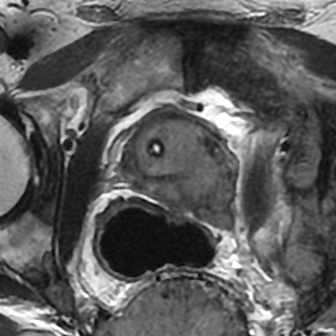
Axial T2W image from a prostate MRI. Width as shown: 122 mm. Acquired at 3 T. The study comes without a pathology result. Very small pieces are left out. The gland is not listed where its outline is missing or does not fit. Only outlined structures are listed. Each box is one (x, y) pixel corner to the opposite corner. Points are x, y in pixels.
- This slice is at the mid-gland.
- Position of the prostate gland: box (118, 108) to (236, 232).
- Periprostatic adipose tissue: (218, 107). It is outlined anterior to and on both sides of the prostate. Anterior midline fat thickness: 6 mm.
- The lesion (left side of the gland): box (161, 132) to (232, 227). Size on this slice: 36 x 26 mm. It takes up about 40% of the gland's cross-section. Relative to the tissue around it, it is mildly hypointense.
- On this slice the prostate is 43 mm wide and 45 mm front to back.